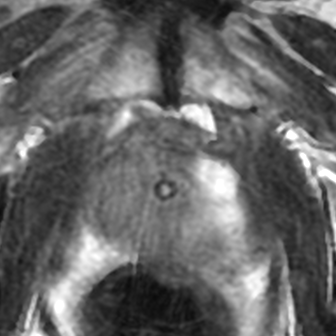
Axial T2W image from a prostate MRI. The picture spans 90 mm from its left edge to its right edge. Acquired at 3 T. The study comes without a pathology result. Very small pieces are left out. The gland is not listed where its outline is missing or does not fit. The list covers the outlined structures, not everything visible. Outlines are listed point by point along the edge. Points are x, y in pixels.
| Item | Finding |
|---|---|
| Level | mid-gland |
| Prostate gland | outline (138, 125) (194, 128) (209, 154) (244, 171) (267, 223) (250, 259) (208, 275) (164, 273) (125, 263) (89, 229) (80, 213) (82, 174) (98, 151) |
| Periprostatic adipose tissue | outline (133, 102) (171, 105) (210, 102) (220, 114) (222, 133) (210, 133) (183, 119) (158, 118) (133, 128) (109, 145) (100, 145) (98, 132) (105, 116) (118, 105); anterior to the gland; 4 mm thick in the anterior midline |
| Lesion | right side of the gland; outline (116, 148) (134, 148) (145, 158) (151, 196) (131, 231) (122, 241) (107, 241) (97, 219) (99, 182) (93, 168); 25 x 15 mm |
| Gland size | 50 x 40 mm (transverse x anteroposterior) |